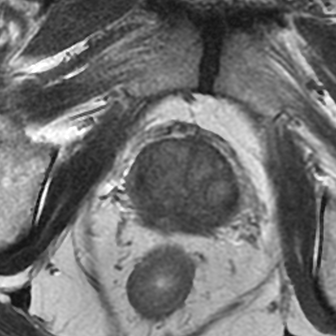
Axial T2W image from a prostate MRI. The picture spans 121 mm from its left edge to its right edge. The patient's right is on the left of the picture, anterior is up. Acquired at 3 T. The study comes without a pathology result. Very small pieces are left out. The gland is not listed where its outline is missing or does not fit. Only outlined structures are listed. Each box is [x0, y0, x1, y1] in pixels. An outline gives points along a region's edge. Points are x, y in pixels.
Findings: The slice passes through the prostate at the mid-gland. The prostate gland is at box [126, 122, 256, 235]. Position of the central gland: box [141, 139, 236, 217]. The periprostatic fat is at outline 183,87 187,91 215,92 235,101 260,129 270,155 282,253 266,252 244,235 234,233 234,229 255,219 261,208 261,200 240,150 208,125 178,122 163,125 145,135 128,156 124,170 124,197 131,214 92,208 93,195 101,178 133,126 161,96. It is outlined anterior to and on both sides of the prostate. This slice has no outlined lesion. On this slice the prostate is 47 mm wide and 41 mm front to back. The central gland makes up about 50% of the gland's cross-section.